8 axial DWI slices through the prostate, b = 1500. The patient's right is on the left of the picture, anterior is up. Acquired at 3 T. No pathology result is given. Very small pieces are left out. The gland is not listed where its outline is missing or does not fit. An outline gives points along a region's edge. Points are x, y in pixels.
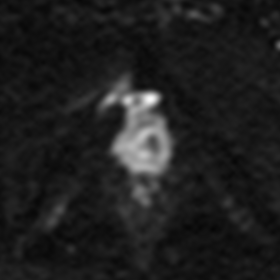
Picture 1. The prostate gland is at outline (126, 98) (154, 98) (185, 126) (181, 160) (168, 177) (154, 184) (136, 184) (112, 167) (115, 126).
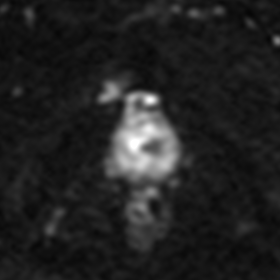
Picture 2. The prostate gland is at outline (148, 93) (164, 94) (176, 106) (179, 173) (148, 189) (125, 189) (98, 171) (94, 126) (106, 111). Lesion 1 is in the right side of the gland, crossing the midline, at outline (125, 114) (141, 114) (145, 117) (145, 129) (142, 133) (142, 143) (145, 146) (143, 161) (128, 160) (112, 144) (112, 122).
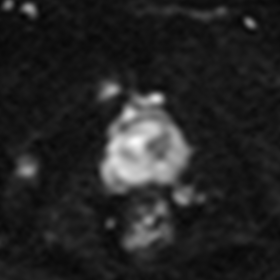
Picture 3. The prostate gland is at outline (123, 87) (168, 94) (196, 123) (203, 176) (198, 187) (177, 205) (115, 209) (102, 200) (91, 174) (91, 125) (105, 102). Lesion 1 (right side of the gland, crossing the midline): outline (133, 101) (150, 101) (158, 112) (162, 129) (158, 151) (171, 172) (171, 180) (158, 188) (123, 184) (102, 160) (102, 142) (112, 122).
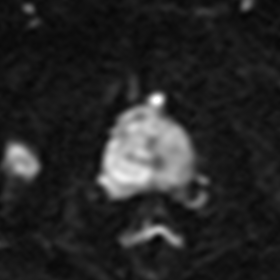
Picture 4. Position of the prostate gland: outline (139, 98) (167, 101) (191, 115) (202, 180) (195, 196) (184, 204) (113, 214) (88, 195) (88, 157) (99, 121). Lesion 1 (right posterior gland): outline (114, 141) (125, 146) (136, 167) (155, 176) (154, 187) (135, 198) (119, 197) (102, 187) (102, 145).
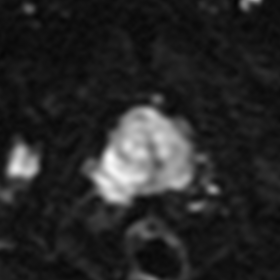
Picture 5. Prostate gland: outline (128, 93) (173, 100) (202, 125) (209, 187) (197, 202) (150, 209) (128, 219) (105, 219) (71, 190) (68, 155) (76, 147) (93, 145) (94, 122) (116, 97). Lesion 1 is in the right posterior gland, at outline (103, 141) (110, 141) (118, 148) (133, 167) (151, 175) (151, 190) (127, 211) (113, 211) (99, 204) (78, 182) (82, 159) (93, 154).
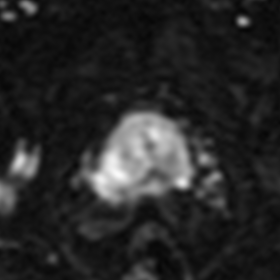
Picture 6. Prostate gland: outline (132, 104) (158, 104) (181, 115) (198, 145) (201, 187) (194, 197) (170, 198) (123, 221) (93, 224) (72, 204) (75, 166) (95, 133). Lesion 1 (right posterior gland): outline (110, 141) (118, 142) (138, 176) (138, 200) (128, 208) (108, 208) (92, 200) (92, 179) (108, 156).
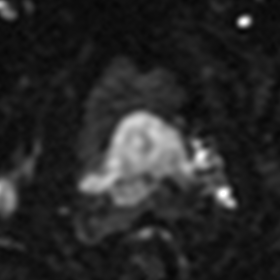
Picture 7. Position of the prostate gland: outline (132, 104) (171, 115) (188, 129) (188, 170) (175, 190) (151, 204) (109, 204) (89, 194) (85, 179) (105, 152) (115, 122).
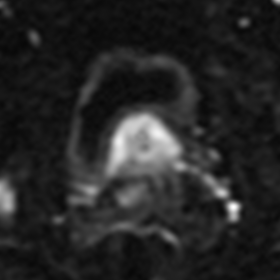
Picture 8. The prostate gland is at outline (123, 108) (163, 111) (181, 128) (185, 176) (180, 181) (116, 184) (99, 171) (95, 136). Lesion 2 is in the gland on both sides of the midline, at outline (128, 114) (148, 114) (157, 118) (177, 134) (178, 153) (171, 158) (162, 157) (153, 145) (147, 142) (134, 164) (127, 171) (118, 170) (112, 163) (112, 135) (119, 118).
{"gland": "largest cross-section on picture 5", "lesion 1": "right side of the gland; pictures 2 to 6, largest on picture 3; markedly hyperintense to the adjacent tissue on picture 3", "lesion 2": "gland on both sides of the midline; picture 8; markedly hyperintense to the adjacent tissue"}